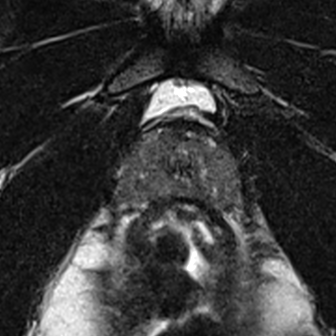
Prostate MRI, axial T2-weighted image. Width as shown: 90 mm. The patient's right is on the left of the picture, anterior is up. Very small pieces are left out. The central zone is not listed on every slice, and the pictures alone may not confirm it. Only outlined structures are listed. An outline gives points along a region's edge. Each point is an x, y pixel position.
{"peripheral zone (PZ)": "outline 149,131 159,134 152,143 152,163 169,179 192,179 200,175 208,167 208,152 201,139 210,138 231,157 238,170 238,200 214,207 192,189 178,188 148,205 128,203 119,190 119,176 132,149", "transition zone (TZ)": "outline 172,131 204,146 208,160 193,180 172,180 151,162 153,139", "anterior fibromuscular stroma": "outline 164,125 193,125 202,129 204,136 186,136 179,131 161,128", "gland size": "32 x 22 mm (transverse x anteroposterior)", "transition zone share": "about 30% of the gland's area"}